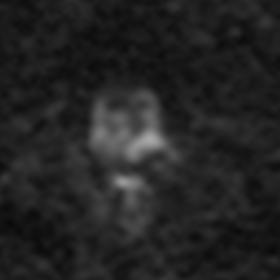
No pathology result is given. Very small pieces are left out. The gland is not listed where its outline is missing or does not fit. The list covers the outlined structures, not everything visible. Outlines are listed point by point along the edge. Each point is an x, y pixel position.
- Axial diffusion-weighted MRI of the prostate (b = 1500 s/mm²).
- Prostate: outline (109, 70) (138, 70) (177, 96) (177, 139) (152, 177) (108, 177) (79, 157) (83, 96).
- The lesion lies in the left posterior gland, crossing the midline: outline (129, 124) (158, 130) (158, 153) (153, 158) (125, 159) (116, 154) (115, 130). It is markedly hyperintense to the adjacent prostate tissue.